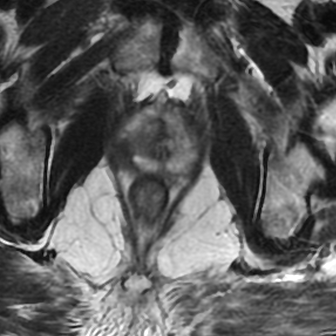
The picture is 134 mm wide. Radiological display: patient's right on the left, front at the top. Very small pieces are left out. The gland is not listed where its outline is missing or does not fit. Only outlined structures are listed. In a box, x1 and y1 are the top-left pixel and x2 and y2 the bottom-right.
- Prostate MRI, axial T2-weighted image.
- Level: apex.
- Prostate gland: box x1=103 y1=96 x2=205 y2=178.
- The lesion is in the right side of the gland, at box x1=110 y1=120 x2=161 y2=175. It measures 26 x 14 mm. It is mildly hypointense to the adjacent prostate tissue.
- On this slice the prostate is 41 mm wide and 33 mm front to back.